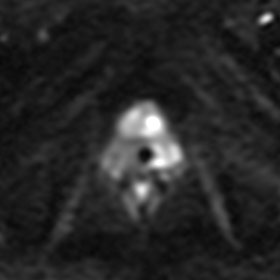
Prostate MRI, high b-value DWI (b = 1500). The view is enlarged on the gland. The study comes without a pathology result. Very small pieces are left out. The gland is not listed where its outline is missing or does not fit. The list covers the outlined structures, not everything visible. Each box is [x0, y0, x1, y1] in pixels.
Findings: The prostate is at box [99, 87, 199, 187]. The lesion (gland on both sides of the midline): box [115, 98, 187, 174]. It takes up about 40% of the gland's cross-section. It is markedly hyperintense to the adjacent prostate tissue.